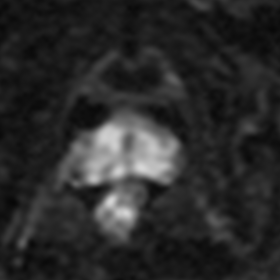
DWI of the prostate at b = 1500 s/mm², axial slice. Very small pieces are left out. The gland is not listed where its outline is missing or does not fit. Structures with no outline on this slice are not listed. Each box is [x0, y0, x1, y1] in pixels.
Findings: Prostate gland: box [56, 92, 196, 211]. The lesion is in the gland on both sides of the midline, at box [77, 110, 181, 197]. It occupies about 45% of the gland on this slice. It is markedly hyperintense to the adjacent prostate tissue.